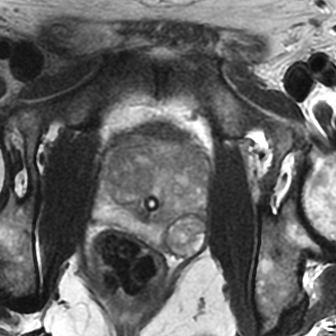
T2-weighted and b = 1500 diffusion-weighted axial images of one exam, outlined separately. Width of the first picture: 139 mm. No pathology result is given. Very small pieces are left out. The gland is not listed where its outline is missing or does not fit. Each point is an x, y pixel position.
T2: lesion at (125, 170).
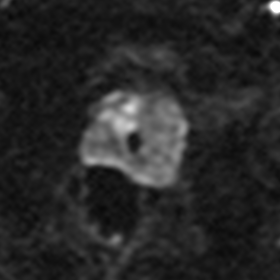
DWI: lesion at (119, 110).
The lesion outlined on T2 is in the right anterior central gland and measures 28 x 19 mm. The lesion outlined on DWI is in the right anterior gland, crossing the midline. Signal: mildly hypointense on T2, hyperintense on DWI.